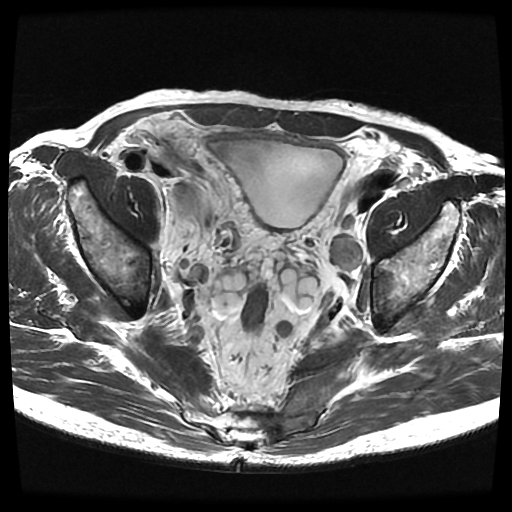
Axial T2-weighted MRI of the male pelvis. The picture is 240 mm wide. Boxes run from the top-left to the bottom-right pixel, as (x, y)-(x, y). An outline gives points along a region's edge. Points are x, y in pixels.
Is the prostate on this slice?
No. The slice lies above the base of the gland.